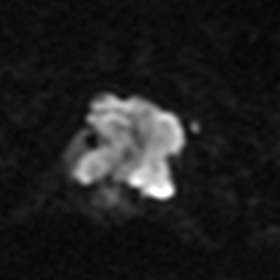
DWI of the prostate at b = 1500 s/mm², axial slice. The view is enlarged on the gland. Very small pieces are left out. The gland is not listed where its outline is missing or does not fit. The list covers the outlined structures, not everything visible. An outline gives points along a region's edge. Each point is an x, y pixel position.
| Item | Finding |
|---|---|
| Prostate | outline 94,89 162,96 183,108 192,125 192,137 180,159 180,203 156,205 122,190 85,196 69,185 65,150 84,125 84,100 |
| Lesion | gland on both sides of the midline; outline 93,99 162,99 179,110 186,141 174,163 177,191 170,198 112,180 95,186 78,183 72,173 72,158 91,136 87,105; about 75% of the gland's cross-section |